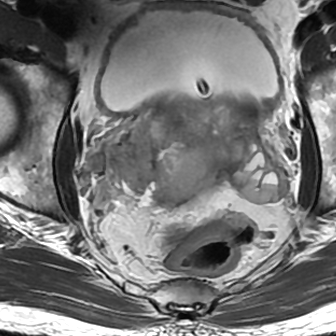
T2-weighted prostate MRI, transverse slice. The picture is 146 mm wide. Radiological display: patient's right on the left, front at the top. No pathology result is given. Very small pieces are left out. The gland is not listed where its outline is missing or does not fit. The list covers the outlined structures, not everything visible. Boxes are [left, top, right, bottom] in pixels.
Findings: The lesion lies in the prostate region, across the midline: box [85, 99, 245, 206]. Size on this slice: 71 x 45 mm.